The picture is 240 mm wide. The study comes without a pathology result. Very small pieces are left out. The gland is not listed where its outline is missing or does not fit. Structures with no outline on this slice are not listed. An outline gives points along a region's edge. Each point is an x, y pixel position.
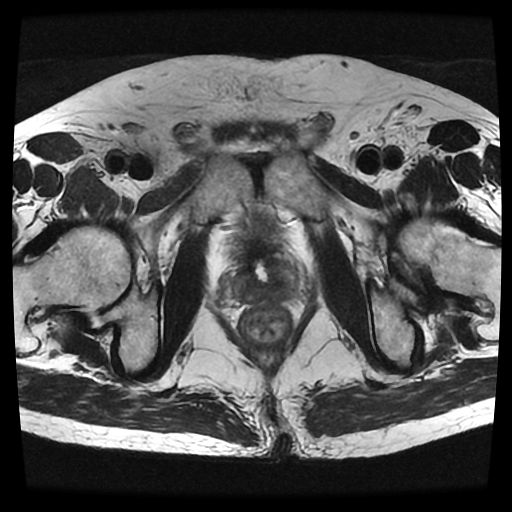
Findings: Prostate MRI, axial T2-weighted image. The slice passes through the prostate at the mid-gland. Position of the prostate: outline (260, 237) (281, 242) (308, 265) (311, 291) (305, 300) (277, 308) (233, 305) (227, 290) (229, 273) (244, 246). The central gland is at outline (259, 244) (300, 270) (302, 286) (293, 300) (252, 304) (234, 297) (232, 280). Periprostatic fat, in 2 parts: outline (229, 213) (238, 213) (243, 218) (243, 241) (228, 278) (229, 302) (222, 303) (215, 298) (209, 280) (207, 244) (212, 227); outline (287, 210) (300, 212) (317, 235) (317, 282) (303, 260) (278, 238) (277, 226). It is outlined on both sides of the prostate. The lesion (left posterior central gland): outline (274, 269) (284, 275) (285, 285) (279, 293) (267, 295) (266, 277). Size on this slice: 13 x 9 mm. Relative to the tissue around it, it is mildly hypointense.